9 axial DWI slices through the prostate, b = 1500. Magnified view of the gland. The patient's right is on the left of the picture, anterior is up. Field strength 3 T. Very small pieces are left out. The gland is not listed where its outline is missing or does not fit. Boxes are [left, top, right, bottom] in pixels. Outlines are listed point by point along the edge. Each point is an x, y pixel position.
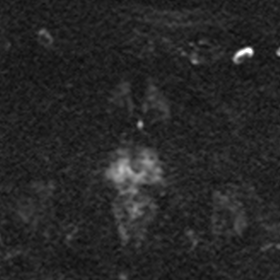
Picture 1. The prostate gland is at box [95, 140, 177, 205]. The lesion (right side of the gland): box [106, 153, 145, 194].
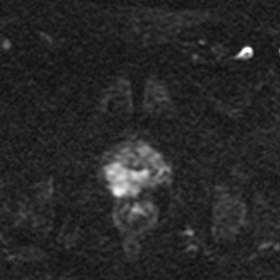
Picture 2. Prostate gland: box [92, 133, 179, 210]. The lesion (right posterior gland): box [100, 164, 141, 196].
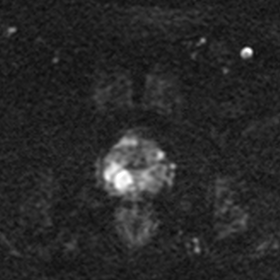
Picture 3. Position of the prostate gland: box [94, 126, 177, 201]. The lesion is in the right posterior gland, at box [100, 159, 136, 194].
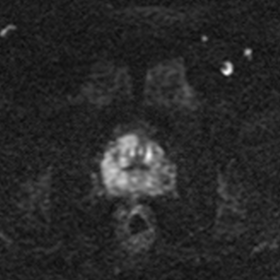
Picture 4. Position of the prostate gland: box [94, 119, 176, 203]. The lesion lies in the right posterior gland: box [102, 153, 133, 196].
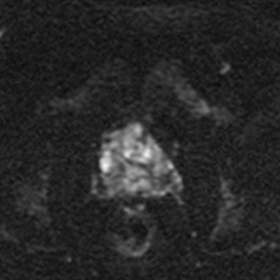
Picture 5. Prostate gland: box [85, 119, 189, 211]. The lesion lies in the right anterior gland, crossing the midline: box [99, 128, 167, 176].
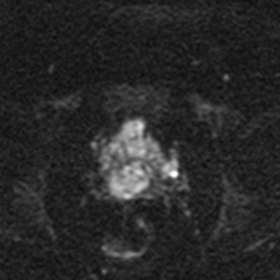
Picture 6. Prostate gland: box [82, 104, 191, 208]. The lesion (gland on both sides of the midline, in 2 parts on this slice): box [104, 159, 150, 198]; outline 133,116 139,116 150,125 150,142 153,148 177,162 177,170 172,179 157,177 143,160 128,150 126,120.
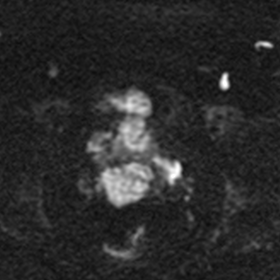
Picture 7. Position of the prostate gland: box [66, 82, 187, 222]. The lesion lies in the left side of the gland, crossing the midline: outline 116,92 141,94 152,112 155,143 167,157 179,164 179,177 175,181 168,181 156,171 152,195 142,205 126,213 118,213 112,209 102,194 99,179 99,169 122,164 138,155 121,139 121,126 117,113 109,104 109,99 112,99.
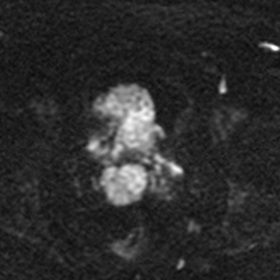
Picture 8. The lesion is in the prostate region, across the midline, at box [83, 107, 189, 211].
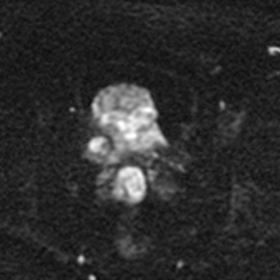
Picture 9. The lesion (prostate region, across the midline): box [85, 90, 186, 217].
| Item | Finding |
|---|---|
| Gland | largest cross-section on picture 7 |
| Lesion | prostate region, across the midline; pictures 1 to 9 |